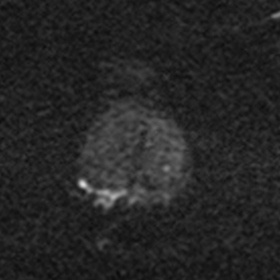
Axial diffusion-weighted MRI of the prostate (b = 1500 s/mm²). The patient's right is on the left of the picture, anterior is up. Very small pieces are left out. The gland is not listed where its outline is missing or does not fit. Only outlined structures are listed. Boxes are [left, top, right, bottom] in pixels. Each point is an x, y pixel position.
- Position of the prostate: box [64, 85, 196, 219].
- The lesion is in the right posterior gland, at (106, 197). It is hyperintense to the adjacent prostate tissue.